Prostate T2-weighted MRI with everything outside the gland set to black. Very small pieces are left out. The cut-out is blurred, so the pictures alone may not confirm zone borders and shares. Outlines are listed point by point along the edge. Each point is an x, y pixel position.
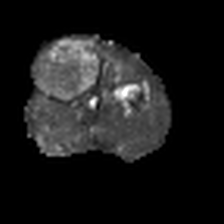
Picture 1. The central gland is at outline 65,34 96,34 114,41 140,54 162,79 171,101 171,128 158,150 131,163 99,150 47,156 28,137 24,109 34,86 31,63 44,41.
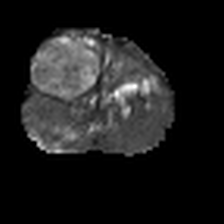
Picture 2. Position of the central gland: outline 57,28 98,28 133,41 149,54 175,95 174,122 158,147 133,156 99,150 47,153 28,137 21,124 21,102 30,83 31,57.
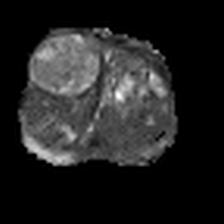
Picture 3. Peripheral zone (PZ): outline 173,116 178,119 178,132 174,143 165,150 158,160 148,166 120,166 107,160 89,160 76,166 54,166 38,159 35,154 28,153 21,142 22,130 33,141 36,141 48,150 75,150 79,153 126,150 129,147 141,147 151,141 158,140 164,134 165,127.
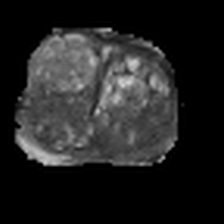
Picture 4. Position of the peripheral zone (PZ): outline 176,114 178,117 178,138 174,147 162,162 151,166 113,166 110,163 86,163 82,166 45,166 35,160 28,159 27,155 15,143 15,130 23,126 27,129 29,137 60,153 107,153 109,151 120,153 124,150 132,150 135,147 141,147 151,141 158,140 164,134 166,126 171,123 172,116.
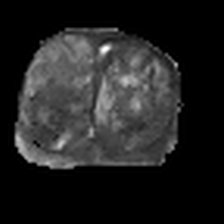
Picture 5. The peripheral zone (PZ) is at outline 177,117 178,141 174,150 166,155 165,162 161,166 79,165 73,169 51,169 28,162 15,146 16,123 24,129 28,139 39,147 61,154 74,163 94,163 97,160 111,160 119,154 132,153 152,146 165,136 166,129 171,126.
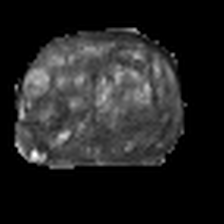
Picture 6. Position of the peripheral zone (PZ): outline 182,101 186,104 184,133 161,166 79,165 73,169 51,169 28,162 15,146 16,123 30,141 74,163 111,160 119,154 132,153 159,141.
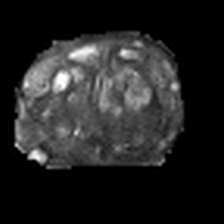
Picture 7. Position of the peripheral zone (PZ): outline 179,100 184,102 184,130 161,166 73,166 70,169 47,169 35,160 28,159 27,155 15,146 16,120 33,141 51,153 76,160 104,160 119,153 150,147 161,137 165,124.
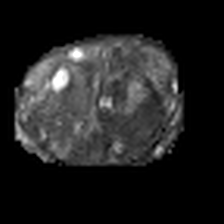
Picture 8. Peripheral zone (PZ): right part outline 16,114 21,117 21,123 27,129 28,136 39,141 40,145 48,153 52,154 54,162 43,162 35,154 28,153 21,146 21,143 15,140; left part outline 181,92 184,94 184,130 179,135 171,152 162,159 154,160 145,166 123,165 128,160 135,159 141,154 148,153 158,143 165,129 165,124 169,116 174,111 178,95.
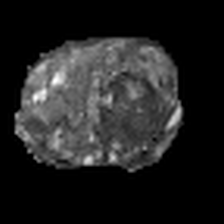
Picture 9. The peripheral zone (PZ) lies on both sides: on the right at outline 18,111 21,112 21,116 27,126 28,133 45,150 60,159 67,160 72,163 86,164 79,169 57,169 53,166 37,162 33,155 28,153 24,143 15,133 15,114; on the left at outline 179,101 184,108 184,124 178,130 177,137 159,162 151,166 145,166 136,172 129,172 117,165 110,165 124,163 148,147 159,135 159,130 166,119 178,107.
Summary: The central gland accounts for about 90% of the outlined gland volume.